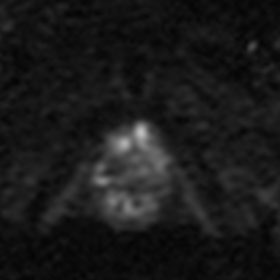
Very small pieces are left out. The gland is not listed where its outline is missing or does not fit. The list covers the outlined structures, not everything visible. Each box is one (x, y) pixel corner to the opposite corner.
Findings: Prostate MRI, high b-value DWI (b = 1500). The prostate gland is at box (92, 117) to (171, 193). No lesion is outlined on this slice.